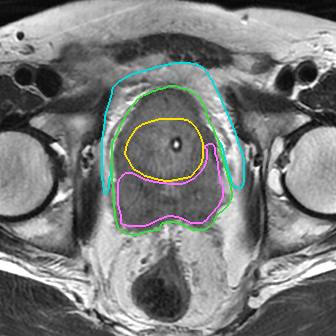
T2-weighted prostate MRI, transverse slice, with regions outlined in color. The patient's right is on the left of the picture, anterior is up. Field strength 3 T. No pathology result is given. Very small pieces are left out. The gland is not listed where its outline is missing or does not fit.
Outlines: Outlined in yellow: the central gland. The cyan line outlines the periprostatic adipose tissue. The green line outlines the prostate. Outlined in magenta: a lesion in the posterior peripheral zone on both sides of the midline.
Level: mid-gland. The central gland makes up about 30% of the gland's cross-section.